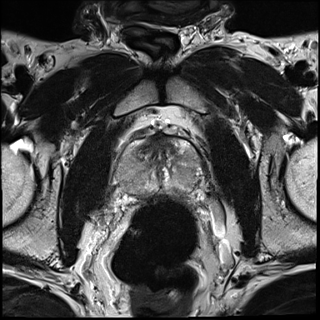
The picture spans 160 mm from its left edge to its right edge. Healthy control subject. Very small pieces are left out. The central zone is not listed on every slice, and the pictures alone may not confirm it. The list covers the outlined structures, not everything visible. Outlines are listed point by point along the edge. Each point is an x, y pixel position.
{"study": "Prostate MRI, axial T2-weighted image", "peripheral zone (PZ)": "right outline 145,138 136,153 139,162 156,175 159,189 153,195 134,195 117,182 117,167 128,145; left outline 175,138 192,144 198,153 201,177 192,193 175,194 163,188 163,178 173,168 174,159 179,153 179,144", "transition zone (TZ)": "outline 152,138 173,138 179,143 178,158 167,175 157,176 138,161 137,150", "anterior fibromuscular stroma": "outline 155,132 164,132 178,138 143,138 146,135 152,135", "gland size": "42 x 31 mm (transverse x anteroposterior)", "peripheral zone signal": "hyperintense to the transition zone"}